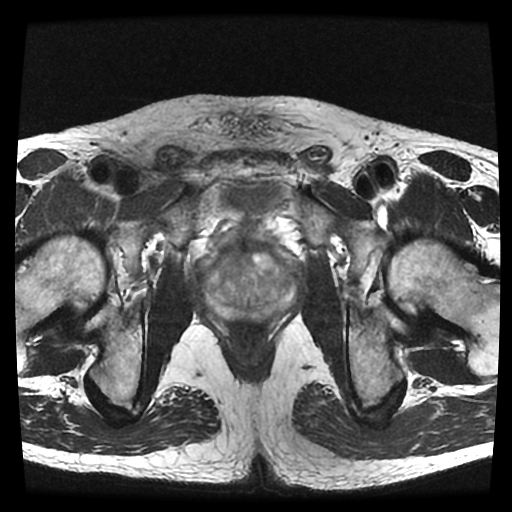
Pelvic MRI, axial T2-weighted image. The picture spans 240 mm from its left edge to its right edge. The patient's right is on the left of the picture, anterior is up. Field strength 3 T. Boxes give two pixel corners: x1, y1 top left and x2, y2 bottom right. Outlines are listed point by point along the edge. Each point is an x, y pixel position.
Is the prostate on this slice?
Yes.
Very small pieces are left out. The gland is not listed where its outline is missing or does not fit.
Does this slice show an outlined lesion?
Yes, one.
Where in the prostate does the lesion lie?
In the right anterior gland, crossing the midline.
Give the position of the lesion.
Outline 226,249 242,249 253,251 256,257 256,264 253,257 250,254 239,251 228,251 224,253 215,263 219,278 222,282 229,284 232,283 240,276 253,271 255,269 255,266 257,273 243,279 237,285 232,287 227,287 218,283 216,273 213,268 213,260 220,252.
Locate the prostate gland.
Box x1=193 y1=234 x2=306 y2=327.
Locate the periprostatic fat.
Outline 207,210 226,213 240,222 256,221 270,213 292,215 303,236 305,257 275,239 252,233 235,233 206,248 189,265 196,225.
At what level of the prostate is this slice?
Mid-gland.